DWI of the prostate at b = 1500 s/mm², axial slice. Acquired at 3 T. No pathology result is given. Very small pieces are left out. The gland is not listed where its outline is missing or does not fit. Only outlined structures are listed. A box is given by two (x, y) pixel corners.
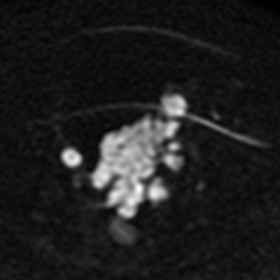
Prostate gland, in 2 parts: box (56, 116)-(169, 218); box (160, 94)-(189, 118). Lesion 1 lies in the gland on both sides of the midline, in 2 parts on this slice: box (89, 116)-(169, 218); box (160, 94)-(189, 118). It occupies about 90% of the gland on this slice. Lesion 2 is in the right side of the gland, at box (56, 147)-(82, 168).